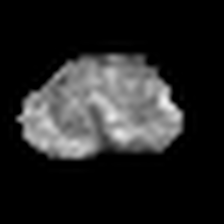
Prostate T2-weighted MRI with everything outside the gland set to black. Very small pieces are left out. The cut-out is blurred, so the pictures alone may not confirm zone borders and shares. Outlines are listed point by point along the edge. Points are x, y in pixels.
Picture 1. Position of the peripheral zone: outline 161,81 169,86 171,100 183,116 182,132 162,152 101,153 90,159 54,159 37,152 23,137 19,117 23,101 31,92 46,88 48,112 58,117 63,127 76,134 105,134 155,115.
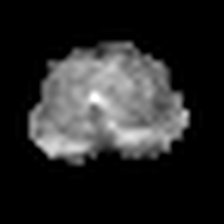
Picture 2. The peripheral zone is at outline 173,92 182,94 189,123 182,138 156,158 128,159 117,153 101,153 83,164 71,165 48,157 29,136 29,114 38,105 61,126 76,134 117,134 155,121 170,106.
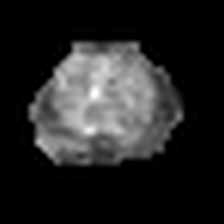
Picture 3. Peripheral zone: outline 160,69 170,75 183,97 182,120 172,130 162,152 146,159 126,159 116,165 59,165 37,146 29,108 42,88 47,91 48,112 76,134 136,134 147,118 157,113 164,94 159,83.
Summary: About 60% of the outlined gland is central gland.